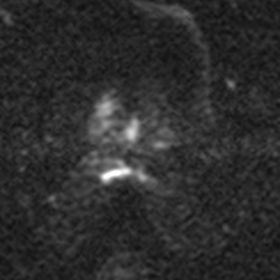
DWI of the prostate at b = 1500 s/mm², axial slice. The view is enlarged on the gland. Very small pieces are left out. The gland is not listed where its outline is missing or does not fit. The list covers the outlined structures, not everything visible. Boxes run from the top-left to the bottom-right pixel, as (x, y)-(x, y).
- The prostate is at box (78, 83)-(193, 161).
- The lesion is in the right side of the gland, at box (85, 90)-(145, 149). It takes up about 35% of the gland's cross-section. Relative to the tissue around it, it is markedly hyperintense.